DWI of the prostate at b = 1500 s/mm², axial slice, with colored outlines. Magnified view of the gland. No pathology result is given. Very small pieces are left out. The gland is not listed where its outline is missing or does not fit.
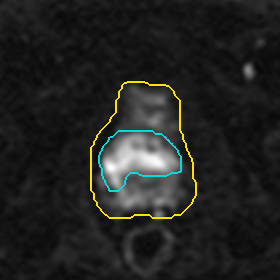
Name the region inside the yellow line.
The prostate.
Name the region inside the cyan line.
A lesion in the gland on both sides of the midline.
Relative to the tissue around it, the lesion is markedly hyperintense.